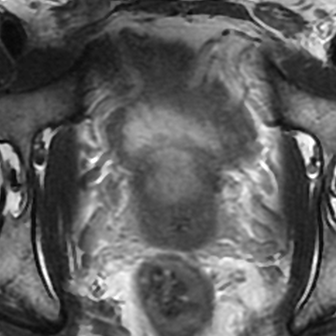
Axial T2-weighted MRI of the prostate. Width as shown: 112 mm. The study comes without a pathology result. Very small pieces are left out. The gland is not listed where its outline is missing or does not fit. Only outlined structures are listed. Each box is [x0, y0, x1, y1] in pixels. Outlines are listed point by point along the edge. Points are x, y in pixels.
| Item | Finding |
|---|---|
| Level | base |
| Prostate gland | box [130, 137, 226, 254] |
| Central gland | box [143, 146, 209, 205] |
| Periprostatic fat | outline 81,154 103,154 123,172 127,226 142,251 94,278 85,298 71,245; outline 272,140 283,143 278,167 278,216 286,278 255,256 231,248 226,243 230,214 226,177; on both sides of the gland; 1.2 times the gland's area |
| Lesion | prostate region, across the midline; box [153, 206, 215, 246]; 21 x 13 mm; mildly hypointense to the adjacent tissue |
| Gland size | 32 x 39 mm (transverse x anteroposterior) |